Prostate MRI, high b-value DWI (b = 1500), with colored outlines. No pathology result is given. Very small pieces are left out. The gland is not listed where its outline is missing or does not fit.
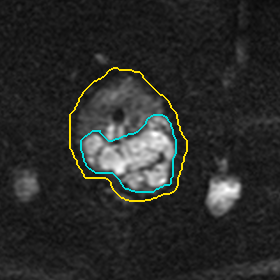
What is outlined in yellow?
The prostate gland.
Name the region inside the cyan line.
A lesion in the posterior gland on both sides of the midline.
Relative to the tissue around it, the lesion is markedly hyperintense.